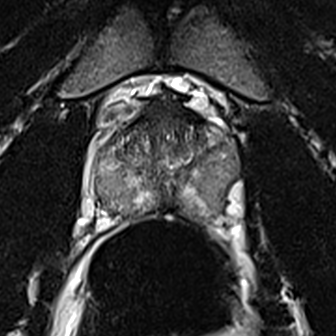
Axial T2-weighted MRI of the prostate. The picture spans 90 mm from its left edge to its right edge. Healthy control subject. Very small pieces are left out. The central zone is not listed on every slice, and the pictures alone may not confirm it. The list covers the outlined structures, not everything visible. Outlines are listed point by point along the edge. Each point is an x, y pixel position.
- Peripheral zone (PZ): right part outline 116,142 130,167 158,188 153,205 140,214 119,214 98,190 103,157; left part outline 210,126 226,134 234,159 234,180 223,206 211,220 203,220 191,212 182,186 198,165.
- The transition zone (TZ) is at outline 141,123 198,132 200,167 180,181 134,169 125,146.
- Anterior fibromuscular stroma (AFMS): outline 152,111 193,113 205,117 206,122 192,125 180,119 155,119 148,123 132,124.
- The transition zone makes up about 35% of the gland's cross-section.
- The peripheral zone has higher T2 signal than the transition zone.